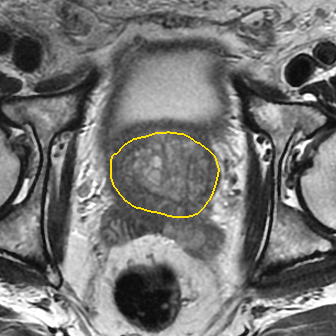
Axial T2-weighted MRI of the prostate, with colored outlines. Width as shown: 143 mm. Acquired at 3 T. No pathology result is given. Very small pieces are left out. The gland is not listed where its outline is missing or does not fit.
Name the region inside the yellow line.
The prostate.
Level: base. On this slice the prostate is 45 mm wide and 35 mm front to back.